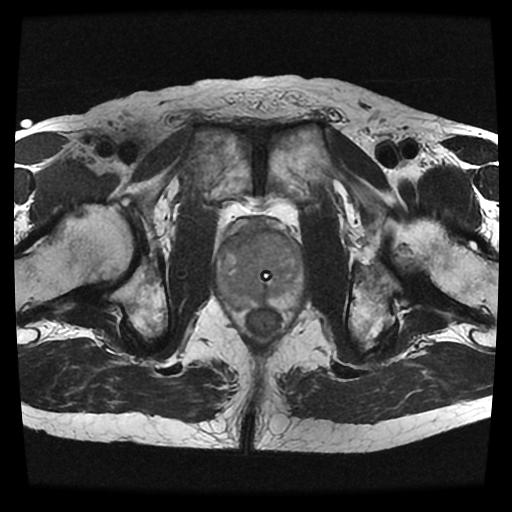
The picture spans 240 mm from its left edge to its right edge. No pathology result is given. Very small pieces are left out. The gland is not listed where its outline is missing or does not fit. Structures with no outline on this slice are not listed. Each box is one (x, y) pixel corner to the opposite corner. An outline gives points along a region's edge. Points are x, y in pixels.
T2-weighted prostate MRI, transverse slice. This slice is at the mid-gland. The prostate gland is at box (213, 216) to (307, 310). The periprostatic fat is at outline 274,192 289,196 298,205 302,222 302,246 288,226 270,217 240,216 213,240 217,211 227,197 250,194 261,198. It is outlined anterior to the prostate. Fat-to-gland area ratio on this slice: about 0.3. The lesion is in the right side of the gland, at box (220, 230) to (260, 296). It measures 31 x 19 mm. It takes up about 25% of the gland's cross-section.